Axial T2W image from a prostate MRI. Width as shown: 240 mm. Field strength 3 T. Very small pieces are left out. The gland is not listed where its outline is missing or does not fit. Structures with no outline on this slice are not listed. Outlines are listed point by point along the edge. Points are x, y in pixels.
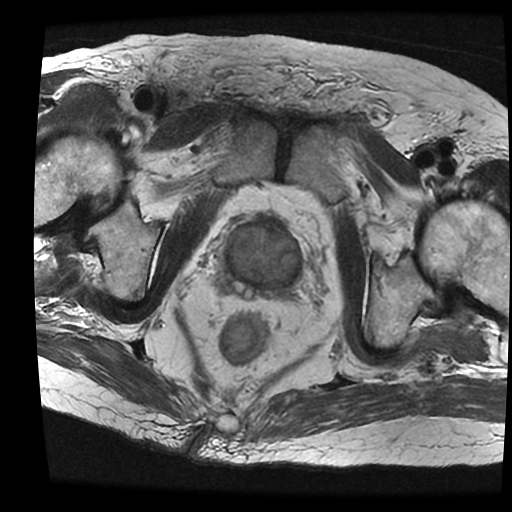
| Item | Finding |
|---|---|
| Prostate gland | outline 251,211 279,213 301,237 310,276 289,297 250,301 215,266 219,232 |
| Central gland | outline 254,221 283,222 291,232 303,256 302,275 293,286 257,294 245,289 231,270 226,260 230,234 |
| Periprostatic adipose tissue | outline 260,180 314,189 329,208 336,224 342,281 341,315 337,322 329,322 296,301 307,291 311,281 310,257 293,222 280,213 268,210 249,212 233,218 221,230 215,249 215,264 222,283 198,283 188,277 192,256 215,215 238,191; anterior to and on both sides of the gland; 14 mm thick in the anterior midline; 1.2 times the gland's area |
| Lesion | none outlined |